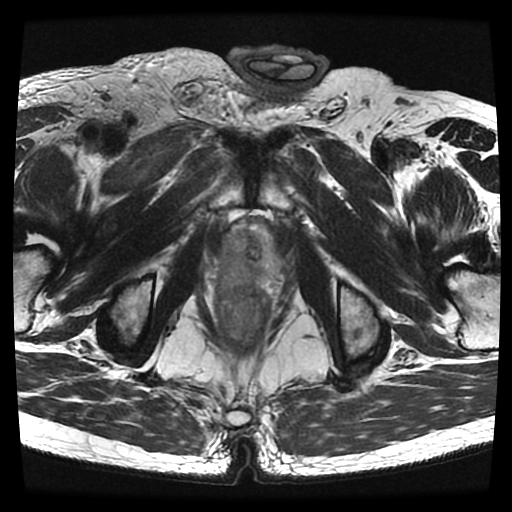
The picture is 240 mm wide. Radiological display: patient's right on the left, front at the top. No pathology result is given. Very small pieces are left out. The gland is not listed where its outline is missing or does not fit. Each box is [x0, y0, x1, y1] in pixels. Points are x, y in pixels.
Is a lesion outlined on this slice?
Yes, one.
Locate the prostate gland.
Box [212, 224, 274, 298].
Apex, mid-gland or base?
Apex.
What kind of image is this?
Prostate MRI, axial T2-weighted image.
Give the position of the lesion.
Box [214, 251, 251, 296].
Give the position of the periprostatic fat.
(269, 208).
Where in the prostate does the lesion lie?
In the right posterior gland.